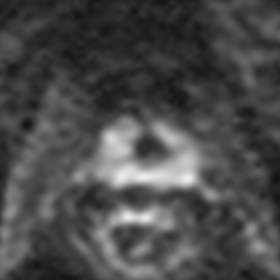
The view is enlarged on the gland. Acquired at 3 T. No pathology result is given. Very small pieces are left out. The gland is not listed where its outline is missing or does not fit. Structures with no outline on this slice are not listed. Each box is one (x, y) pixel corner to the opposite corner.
Axial diffusion-weighted MRI of the prostate (b = 1500 s/mm²). The prostate is at box (75, 104) to (215, 185). The lesion is in the right side of the gland, at box (93, 131) to (147, 172). It is hyperintense to the adjacent prostate tissue.